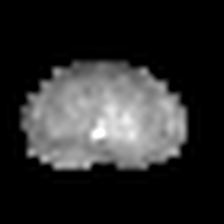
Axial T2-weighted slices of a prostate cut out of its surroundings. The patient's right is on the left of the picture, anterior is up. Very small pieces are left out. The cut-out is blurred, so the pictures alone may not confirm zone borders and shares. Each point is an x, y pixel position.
Picture 1. The peripheral zone is at (41, 144).
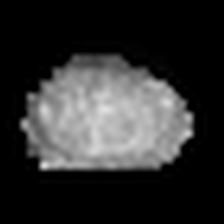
Picture 2. The peripheral zone is at (179, 120).
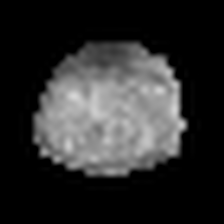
Picture 3. Peripheral zone: (169, 146).
- About 75% of the outlined gland is central gland.